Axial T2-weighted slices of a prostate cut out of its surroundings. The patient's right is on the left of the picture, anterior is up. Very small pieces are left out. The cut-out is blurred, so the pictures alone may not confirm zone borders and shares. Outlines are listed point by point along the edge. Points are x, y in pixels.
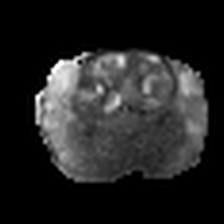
Picture 1. Position of the peripheral zone: outline (75, 57) (80, 57) (78, 83) (70, 98) (70, 117) (84, 136) (119, 148) (148, 144) (173, 127) (177, 119) (174, 61) (199, 72) (208, 100) (208, 134) (200, 162) (169, 179) (144, 178) (140, 171) (115, 182) (75, 182) (67, 178) (51, 162) (40, 136) (36, 96) (47, 84) (51, 69) (60, 60).
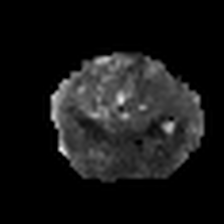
Picture 2. Peripheral zone: outline (71, 72) (78, 76) (70, 94) (78, 119) (95, 136) (119, 144) (140, 144) (144, 137) (173, 119) (173, 81) (180, 76) (200, 96) (204, 111) (200, 147) (169, 178) (114, 182) (83, 178) (59, 151) (59, 135) (51, 119) (51, 96).
{"gland": "largest cross-section on picture 1", "central gland": "about 45% of the outlined gland", "peripheral zone": "about 55% of the outlined gland"}